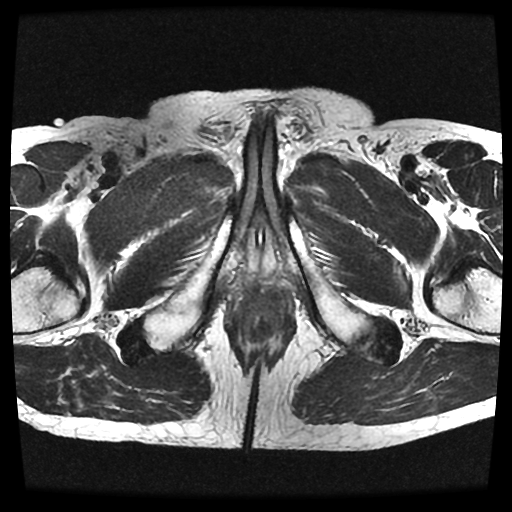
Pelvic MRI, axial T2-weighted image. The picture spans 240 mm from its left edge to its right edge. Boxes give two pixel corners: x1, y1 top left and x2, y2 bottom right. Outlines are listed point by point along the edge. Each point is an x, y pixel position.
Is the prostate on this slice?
No. The slice is inferior to the prostate apex.